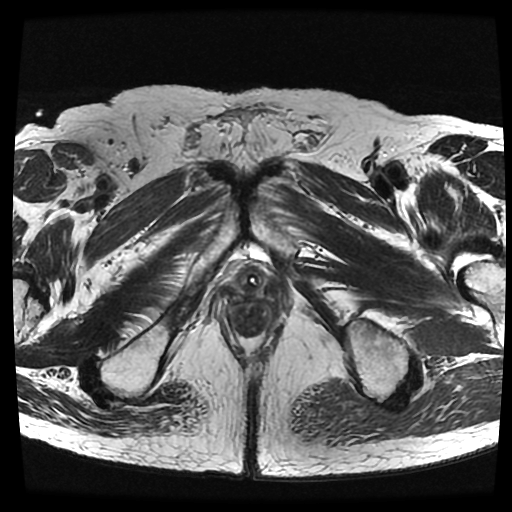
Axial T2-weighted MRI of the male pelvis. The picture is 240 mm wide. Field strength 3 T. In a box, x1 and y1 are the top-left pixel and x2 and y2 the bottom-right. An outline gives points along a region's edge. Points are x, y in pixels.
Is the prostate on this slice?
No. The slice is inferior to the prostate apex.